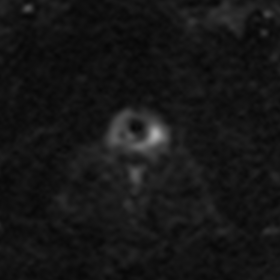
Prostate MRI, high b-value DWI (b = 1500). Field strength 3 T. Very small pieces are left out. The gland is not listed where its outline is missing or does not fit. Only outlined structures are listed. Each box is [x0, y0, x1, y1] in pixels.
Findings: Position of the prostate gland: box [93, 95, 183, 166]. The lesion (left side of the gland): box [141, 119, 168, 151]. It is markedly hyperintense to the adjacent prostate tissue.